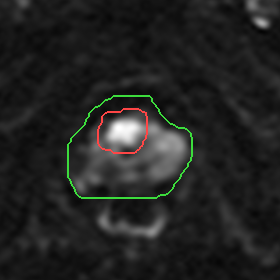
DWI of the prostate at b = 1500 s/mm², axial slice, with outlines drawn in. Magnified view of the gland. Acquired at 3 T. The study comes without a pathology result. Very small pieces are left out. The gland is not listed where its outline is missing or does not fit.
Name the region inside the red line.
A lesion in the anterior gland on both sides of the midline.
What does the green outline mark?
The prostate.
The lesion is markedly hyperintense to the adjacent prostate tissue.